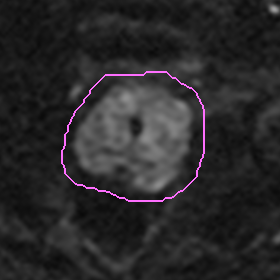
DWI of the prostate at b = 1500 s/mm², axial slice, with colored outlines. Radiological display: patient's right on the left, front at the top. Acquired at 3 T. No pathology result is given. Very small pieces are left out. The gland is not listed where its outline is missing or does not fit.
Outlines: Outlined in magenta: the prostate.